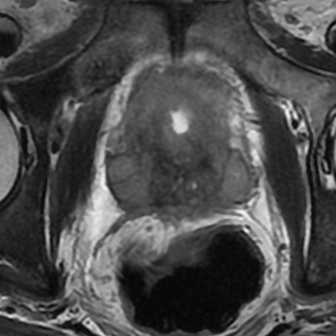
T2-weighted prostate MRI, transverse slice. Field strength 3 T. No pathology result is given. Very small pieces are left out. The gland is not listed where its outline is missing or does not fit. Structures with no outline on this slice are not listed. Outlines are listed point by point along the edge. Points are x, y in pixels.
{"level": "mid-gland", "prostate gland": "outline (153, 57) (212, 67) (236, 80) (262, 169) (253, 207) (175, 224) (124, 211) (109, 200) (97, 156)", "central gland": "outline (153, 68) (215, 72) (228, 81) (250, 146) (235, 142) (241, 151) (210, 163) (165, 162) (153, 155) (125, 118)", "periprostatic adipose tissue": "outline (144, 46) (177, 52) (203, 46) (247, 70) (262, 116) (263, 141) (270, 171) (274, 239) (249, 215) (261, 186) (261, 170) (253, 151) (253, 129) (236, 81) (211, 67) (178, 66) (154, 58) (141, 81) (128, 95) (120, 122) (98, 157) (106, 202) (112, 211) (128, 219) (93, 249) (89, 263) (75, 270) (73, 252) (86, 208) (86, 154) (106, 97); anterior to and on both sides of the gland; 0.4 times the gland's area", "lesion": "posterior peripheral zone on both sides of the midline; outline (128, 129) (141, 136) (153, 156) (177, 165) (217, 165) (233, 144) (253, 164) (254, 189) (237, 205) (194, 217) (168, 217) (120, 203) (110, 195) (104, 172); about 40% of the gland's cross-section", "central gland share": "about 45% of the gland's area"}